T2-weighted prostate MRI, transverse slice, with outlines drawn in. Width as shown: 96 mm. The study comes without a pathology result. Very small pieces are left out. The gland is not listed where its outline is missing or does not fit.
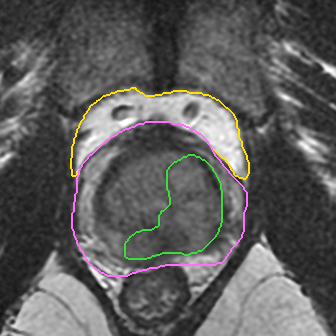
- Yellow: the periprostatic adipose tissue.
- Magenta: the prostate gland.
- Green: a lesion in the left side of the gland, crossing the midline.
This slice is at the mid-gland. On this slice the prostate is 50 mm wide and 44 mm front to back.